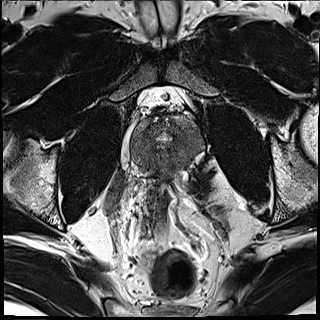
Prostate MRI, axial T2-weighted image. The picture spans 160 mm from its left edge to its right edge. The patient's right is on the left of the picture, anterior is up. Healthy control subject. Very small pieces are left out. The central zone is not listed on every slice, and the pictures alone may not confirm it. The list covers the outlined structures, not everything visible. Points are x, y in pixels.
The peripheral zone lies on both sides: on the right at (143, 154); on the left at (189, 153). The transition zone (TZ) is at (168, 137). Position of the central zone: (171, 164). The anterior fibromuscular stroma (AFMS) is at (159, 119). On this slice the prostate is 35 mm wide and 28 mm front to back. About 30% of the gland's area here is transition zone.